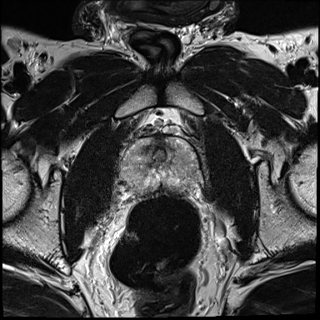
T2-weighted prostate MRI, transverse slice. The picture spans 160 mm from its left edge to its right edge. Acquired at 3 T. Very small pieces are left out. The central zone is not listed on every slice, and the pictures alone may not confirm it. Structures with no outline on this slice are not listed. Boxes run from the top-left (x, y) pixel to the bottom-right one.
{"peripheral zone (PZ)": "right box (121, 139) to (161, 194); left box (163, 138) to (198, 194)", "transition zone (TZ)": "box (138, 138) to (175, 177)", "anterior fibromuscular stroma": "box (140, 133) to (182, 138)", "peripheral zone signal": "hyperintense to the transition zone"}